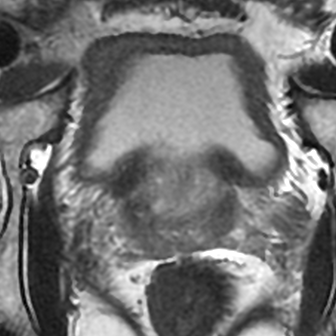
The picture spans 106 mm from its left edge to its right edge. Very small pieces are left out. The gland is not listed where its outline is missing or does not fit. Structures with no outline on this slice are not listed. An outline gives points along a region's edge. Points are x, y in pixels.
Prostate MRI, axial T2-weighted image. This slice is at the base. The prostate is at outline 157,147 202,156 226,188 207,237 191,253 160,250 144,228 141,166. No lesion is outlined on this slice. On this slice the prostate is 26 mm wide and 33 mm front to back.